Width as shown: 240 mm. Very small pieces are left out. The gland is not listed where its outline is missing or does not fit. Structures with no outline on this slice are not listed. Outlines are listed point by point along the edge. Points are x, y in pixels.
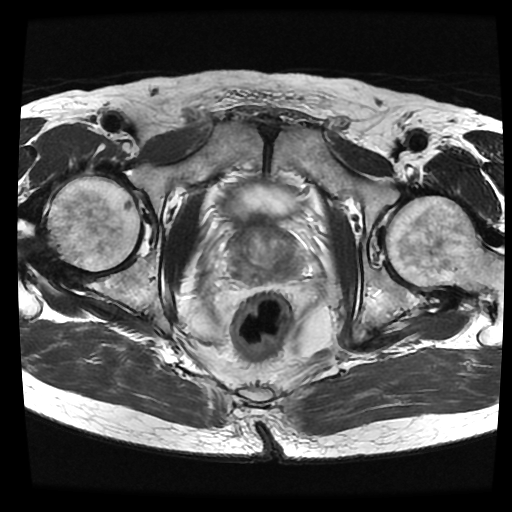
Findings: Axial T2W image from a prostate MRI. The slice passes through the prostate at the base. The prostate is at outline 258,219 283,226 312,248 316,263 311,277 292,286 251,290 228,281 223,272 226,245 241,227. The central gland is at outline 258,223 286,232 296,244 292,262 279,275 255,275 240,257 243,233. This slice has no outlined lesion. About 45% of the gland's area here is central gland.